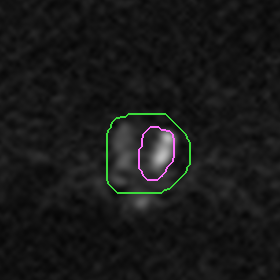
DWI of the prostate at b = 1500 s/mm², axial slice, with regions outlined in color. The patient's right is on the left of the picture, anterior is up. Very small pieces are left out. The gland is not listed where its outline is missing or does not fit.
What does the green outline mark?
The prostate gland.
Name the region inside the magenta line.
A lesion in the left side of the gland, crossing the midline.
Relative to the tissue around it, the lesion is markedly hyperintense.